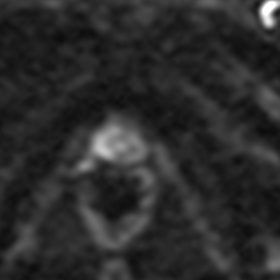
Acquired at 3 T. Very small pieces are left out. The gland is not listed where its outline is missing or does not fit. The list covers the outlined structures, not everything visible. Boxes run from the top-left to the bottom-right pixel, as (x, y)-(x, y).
- Prostate MRI, high b-value DWI (b = 1500).
- The prostate gland is at box (80, 104)-(160, 180).
- No lesion is outlined on this slice.